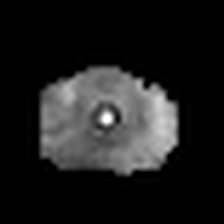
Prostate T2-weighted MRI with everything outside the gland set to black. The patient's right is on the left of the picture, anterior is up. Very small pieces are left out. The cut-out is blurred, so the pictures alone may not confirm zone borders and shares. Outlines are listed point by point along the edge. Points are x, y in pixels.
Picture 1. Peripheral zone (PZ): outline 152,84 160,85 178,106 178,142 159,169 136,170 130,175 111,170 64,170 41,156 40,95 48,86 52,109 78,146 124,147 154,121.
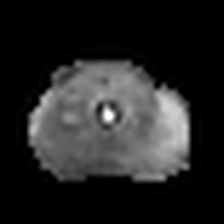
Picture 2. Peripheral zone (PZ): outline 163,86 176,90 189,103 187,169 164,181 135,181 122,175 60,181 41,168 29,144 29,115 49,91 46,120 51,126 52,138 60,146 72,147 90,158 123,158 133,148 146,146 154,138 161,116.
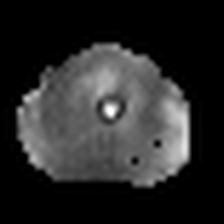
Picture 3. Peripheral zone (PZ): outline 169,80 189,103 189,162 176,175 153,186 136,187 125,181 54,181 30,163 18,139 18,108 25,95 38,90 40,129 53,145 103,164 135,163 160,144.
{"gland": "largest cross-section on picture 3", "central gland": "about 60% of the outlined gland", "peripheral zone": "about 40% of the outlined gland"}